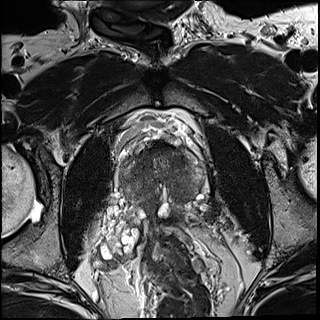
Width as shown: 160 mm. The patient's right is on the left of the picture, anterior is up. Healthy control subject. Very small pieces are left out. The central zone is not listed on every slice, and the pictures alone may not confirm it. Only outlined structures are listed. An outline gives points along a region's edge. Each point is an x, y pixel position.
Findings: T2-weighted prostate MRI, transverse slice. The peripheral zone lies on both sides: on the right at outline 132,157 138,158 138,173 157,188 156,198 152,203 131,201 121,184 122,167; on the left at outline 185,151 191,152 200,163 200,189 191,201 177,202 168,197 165,189 170,186 180,186 189,177 191,166 185,158. Transition zone: outline 151,147 181,150 184,169 175,176 152,177 141,164. Position of the central zone: outline 185,161 190,165 187,180 177,186 153,186 138,174 138,166 142,166 153,176 176,176 181,172. The gland measures 40 mm transverse by 27 mm anteroposterior on this slice. About 30% of the gland's area here is transition zone.